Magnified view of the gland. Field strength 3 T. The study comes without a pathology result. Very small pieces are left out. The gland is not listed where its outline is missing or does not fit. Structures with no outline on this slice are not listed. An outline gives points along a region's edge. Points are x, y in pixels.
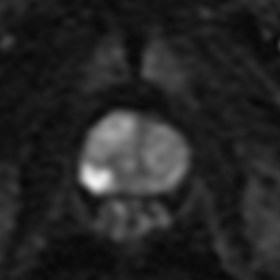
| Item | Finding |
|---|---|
| Study | Axial diffusion-weighted MRI of the prostate (b = 1500 s/mm²) |
| Prostate gland | outline (110, 105) (155, 109) (186, 132) (194, 144) (194, 168) (181, 192) (152, 200) (97, 200) (85, 194) (77, 175) (77, 145) |
| Lesion 1 | right anterior gland; outline (112, 113) (133, 113) (137, 117) (133, 138) (122, 146) (93, 150) (88, 143) (92, 126); hyperintense to the adjacent tissue |
| Lesion 2 | right posterior gland; outline (92, 156) (110, 162) (118, 170) (118, 183) (109, 192) (94, 192) (81, 176) (78, 167) (81, 160); markedly hyperintense to the adjacent tissue |